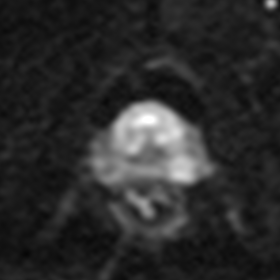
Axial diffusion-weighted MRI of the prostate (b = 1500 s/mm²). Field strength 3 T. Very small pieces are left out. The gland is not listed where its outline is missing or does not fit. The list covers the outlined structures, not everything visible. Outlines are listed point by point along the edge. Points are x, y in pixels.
- The prostate gland is at outline 137,93 172,101 211,136 216,151 211,178 142,182 124,190 94,188 85,175 89,133 106,113.
- The lesion is in the right anterior gland, crossing the midline, at outline 133,105 160,105 172,110 177,115 176,135 172,139 152,140 129,151 113,150 109,146 109,122 117,110. It occupies about 25% of the gland on this slice. Relative to the tissue around it, it is hyperintense.